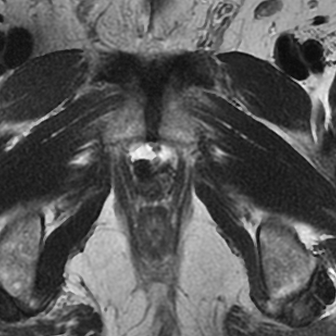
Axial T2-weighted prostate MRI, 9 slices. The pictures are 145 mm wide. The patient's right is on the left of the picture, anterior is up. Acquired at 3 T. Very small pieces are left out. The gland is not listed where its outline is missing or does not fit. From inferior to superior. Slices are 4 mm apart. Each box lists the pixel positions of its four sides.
Picture 1, apex. Position of the prostate: box left=128, top=155, right=176, bottom=205. The lesion lies in the right anterior gland: box left=133, top=157, right=154, bottom=183.
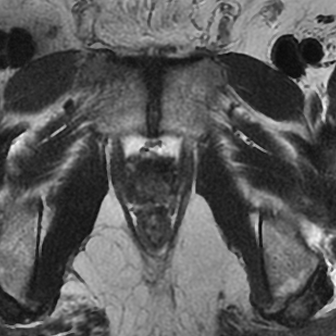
Picture 2, apex. Position of the prostate: box left=122, top=151, right=186, bottom=209. The lesion is in the left anterior gland, crossing the midline, at box left=135, top=158, right=181, bottom=193.
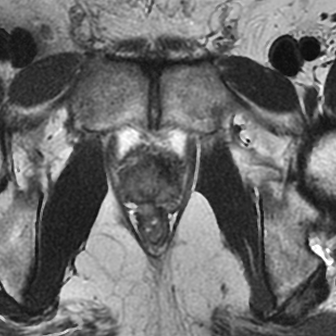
Picture 3, apex. Position of the prostate: box left=114, top=146, right=192, bottom=211. The lesion lies in the left side of the gland: box left=154, top=151, right=185, bottom=205.
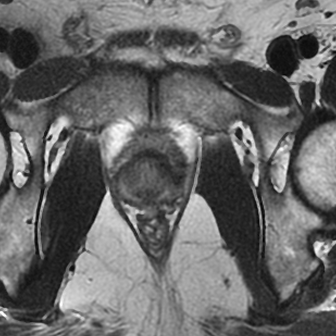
Picture 4, mid-gland. The prostate is at box left=110, top=132, right=195, bottom=213. The lesion lies in the left side of the gland: box left=164, top=139, right=190, bottom=188.
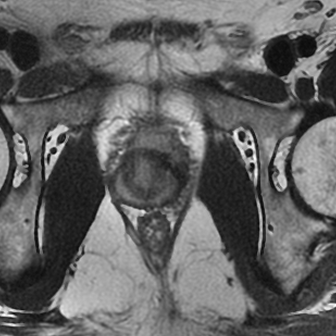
Picture 5, mid-gland. Position of the prostate: box left=106, top=124, right=198, bottom=211. The lesion (left side of the gland): box left=168, top=156, right=193, bottom=193.
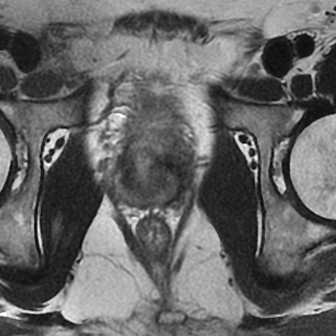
Picture 6, mid-gland. The prostate is at box left=108, top=98, right=203, bottom=214. The lesion lies in the left side of the gland: box left=147, top=136, right=201, bottom=195.
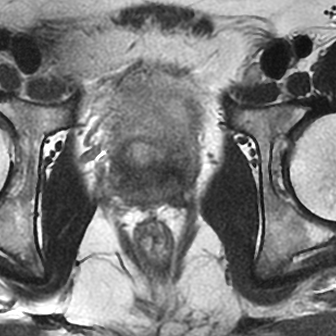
Picture 7, base. The prostate is at box left=102, top=136, right=205, bottom=213. The lesion (gland on both sides of the midline): box left=120, top=151, right=198, bottom=209.
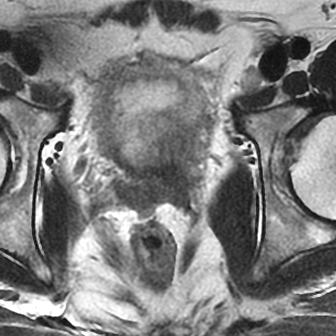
Picture 8. The lesion lies in the prostate region, across the midline: box left=111, top=160, right=194, bottom=222.
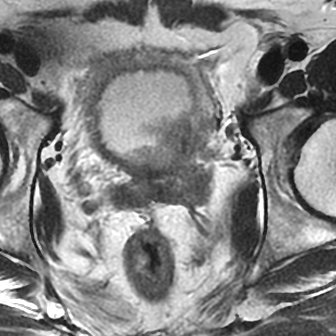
Picture 9. The lesion is in the prostate region, mostly left of the midline, at box left=110, top=114, right=219, bottom=212.
Summary: The gland measures 41 x 50 x 36 mm (transverse x anteroposterior x craniocaudal), with an outlined volume of about 34 mL. The lesion: prostate region, mostly left of the midline, outlined on pictures 1 to 9, largest on picture 9 (58 x 36 mm), about 15 mL. The outlined periprostatic adipose tissue has a volume of about 17 mL, 0.5 times that of the gland.